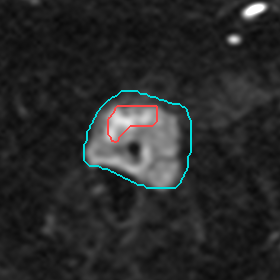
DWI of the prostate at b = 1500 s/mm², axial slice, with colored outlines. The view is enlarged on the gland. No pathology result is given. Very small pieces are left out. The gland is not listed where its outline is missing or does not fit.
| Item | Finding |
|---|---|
| Cyan | prostate gland |
| Red | a lesion in the right anterior gland, crossing the midline |
The lesion is hyperintense to the adjacent prostate tissue.